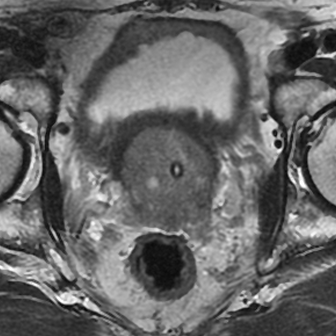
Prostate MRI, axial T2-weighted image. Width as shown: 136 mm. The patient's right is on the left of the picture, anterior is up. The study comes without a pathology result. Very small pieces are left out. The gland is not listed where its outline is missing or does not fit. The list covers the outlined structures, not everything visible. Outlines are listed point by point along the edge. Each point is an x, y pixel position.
- Level: base.
- Prostate: outline (157, 121) (190, 126) (225, 165) (217, 177) (214, 216) (202, 225) (172, 224) (142, 212) (121, 183) (130, 138).
- The periprostatic fat appears in 2 pieces: outline (55, 147) (80, 149) (106, 161) (127, 203) (125, 228) (74, 263) (69, 193) (63, 169) (51, 155); outline (254, 119) (263, 127) (275, 166) (263, 194) (262, 228) (251, 244) (223, 221) (222, 196) (233, 141). It is outlined on both sides of the prostate.
- The lesion is in the right anterior gland, at outline (154, 127) (174, 129) (162, 147) (168, 156) (168, 169) (163, 178) (148, 179) (127, 189) (124, 163) (133, 139). It measures 30 x 18 mm. It occupies about 25% of the gland on this slice.
- The gland measures 42 mm transverse by 41 mm anteroposterior on this slice.